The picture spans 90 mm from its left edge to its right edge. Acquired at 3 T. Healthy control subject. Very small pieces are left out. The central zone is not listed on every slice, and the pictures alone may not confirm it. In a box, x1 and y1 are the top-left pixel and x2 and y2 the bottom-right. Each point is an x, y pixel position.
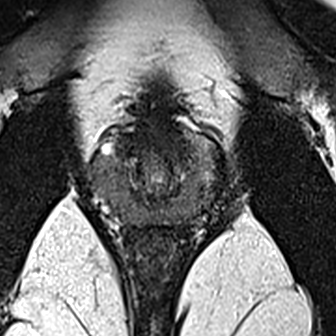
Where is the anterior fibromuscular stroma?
Box x1=129 y1=135 x2=181 y2=146.
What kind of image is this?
Axial T2-weighted MRI of the prostate.
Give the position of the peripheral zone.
Box x1=97 y1=144 x2=141 y2=228; box x1=175 y1=133 x2=220 y2=220.
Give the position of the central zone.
Box x1=136 y1=206 x2=182 y2=228.
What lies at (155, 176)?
The transition zone (TZ).